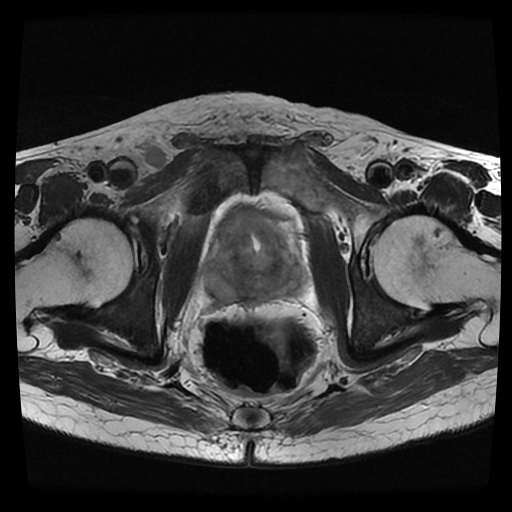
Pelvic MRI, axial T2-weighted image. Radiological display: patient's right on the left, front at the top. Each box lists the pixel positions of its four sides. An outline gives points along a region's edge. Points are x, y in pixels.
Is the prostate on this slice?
Yes.
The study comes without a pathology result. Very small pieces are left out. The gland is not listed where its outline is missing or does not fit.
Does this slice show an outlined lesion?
Yes, one.
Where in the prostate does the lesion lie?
In the gland on both sides of the midline.
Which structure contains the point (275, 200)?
The periprostatic fat.
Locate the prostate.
Box left=205, top=206, right=307, bottom=310.
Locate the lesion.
Box left=206, top=211, right=299, bottom=300.